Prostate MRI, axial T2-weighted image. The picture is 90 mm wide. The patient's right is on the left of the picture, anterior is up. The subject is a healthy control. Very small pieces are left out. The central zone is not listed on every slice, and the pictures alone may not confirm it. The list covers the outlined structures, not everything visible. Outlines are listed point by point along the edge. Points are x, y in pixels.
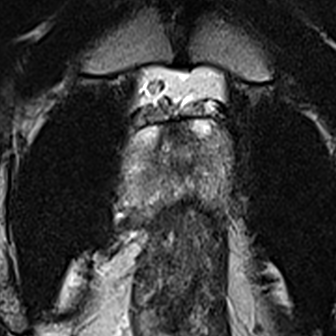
Findings: Position of the peripheral zone: outline 196,119 226,133 236,152 234,183 226,200 216,208 199,208 188,201 169,201 158,210 129,206 118,165 126,139 157,123 164,129 155,145 159,171 164,176 188,176 202,160 202,142 192,135. Transition zone: outline 164,133 192,135 202,143 200,163 191,173 170,174 156,162 155,149. Position of the anterior fibromuscular stroma (AFMS): outline 165,123 187,124 189,133 165,133. The peripheral zone has higher T2 signal than the transition zone.